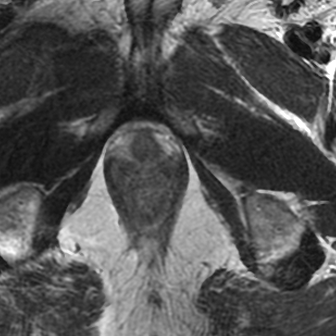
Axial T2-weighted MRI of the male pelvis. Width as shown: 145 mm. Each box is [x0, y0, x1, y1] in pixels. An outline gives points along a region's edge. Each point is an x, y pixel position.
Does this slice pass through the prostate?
No. The slice is inferior to the prostate apex.